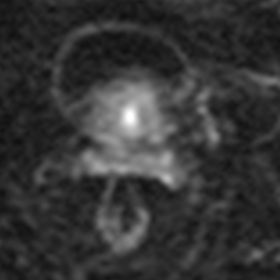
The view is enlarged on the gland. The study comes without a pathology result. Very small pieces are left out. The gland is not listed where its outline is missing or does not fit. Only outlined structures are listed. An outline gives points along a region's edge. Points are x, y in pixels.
Axial diffusion-weighted MRI of the prostate (b = 1500 s/mm²). Prostate gland: outline 117,75 161,75 184,94 188,125 176,146 151,157 121,157 84,138 81,100 98,83. No lesion is outlined on this slice.